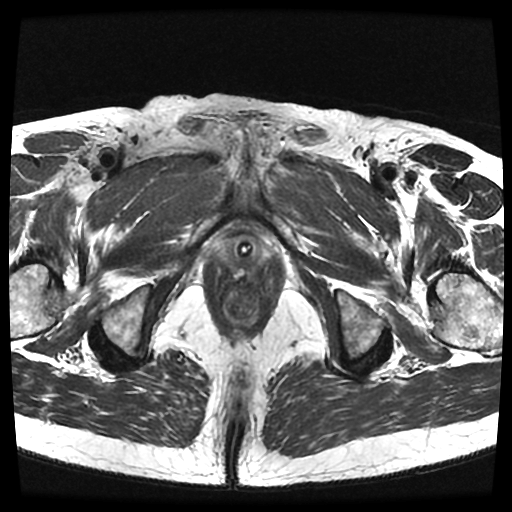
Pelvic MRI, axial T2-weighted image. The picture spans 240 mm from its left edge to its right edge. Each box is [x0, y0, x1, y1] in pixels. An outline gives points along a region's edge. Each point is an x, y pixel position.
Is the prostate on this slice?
No. The slice lies below the apex of the gland.